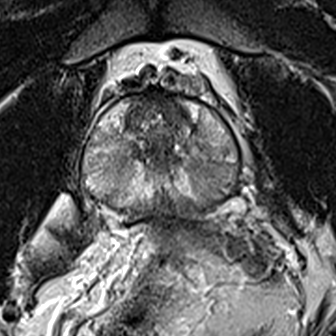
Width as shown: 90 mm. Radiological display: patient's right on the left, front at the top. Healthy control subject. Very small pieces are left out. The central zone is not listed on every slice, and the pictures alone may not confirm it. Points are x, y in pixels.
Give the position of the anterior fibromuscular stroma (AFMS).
(145, 103).
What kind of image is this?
T2-weighted prostate MRI, transverse slice.
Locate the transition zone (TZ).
(159, 142).
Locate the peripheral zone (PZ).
(113, 176); (213, 172).